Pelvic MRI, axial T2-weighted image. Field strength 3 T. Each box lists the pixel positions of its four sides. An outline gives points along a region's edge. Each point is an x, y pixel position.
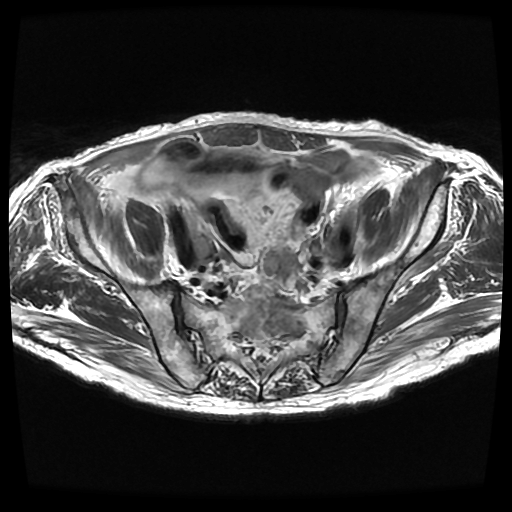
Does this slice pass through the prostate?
No. The slice is superior to the prostate base.